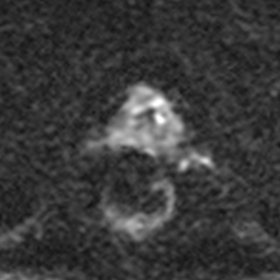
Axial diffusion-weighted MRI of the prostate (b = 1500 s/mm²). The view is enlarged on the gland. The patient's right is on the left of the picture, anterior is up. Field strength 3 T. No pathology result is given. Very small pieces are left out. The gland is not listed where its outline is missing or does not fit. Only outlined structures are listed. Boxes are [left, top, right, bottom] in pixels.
Prostate gland: box [97, 74, 192, 154]. The lesion (gland on both sides of the midline): box [125, 96, 170, 124]. Relative to the tissue around it, it is hyperintense.